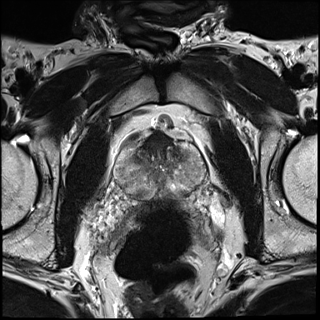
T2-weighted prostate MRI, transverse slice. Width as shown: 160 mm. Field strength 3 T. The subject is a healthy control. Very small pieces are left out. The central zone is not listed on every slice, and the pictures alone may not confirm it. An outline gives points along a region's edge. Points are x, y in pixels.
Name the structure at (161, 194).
The central zone.
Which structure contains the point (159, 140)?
The anterior fibromuscular stroma (AFMS).
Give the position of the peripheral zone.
Outline 138,141 141,145 133,152 133,159 156,183 157,192 152,200 135,200 123,193 114,178 113,165 120,152; outline 178,143 188,143 198,149 206,173 206,179 184,198 173,198 162,188 163,181 187,159 187,154.
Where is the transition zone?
Outline 170,145 183,149 186,160 173,170 170,177 156,183 150,174 139,168 133,152 142,146 146,150 157,151.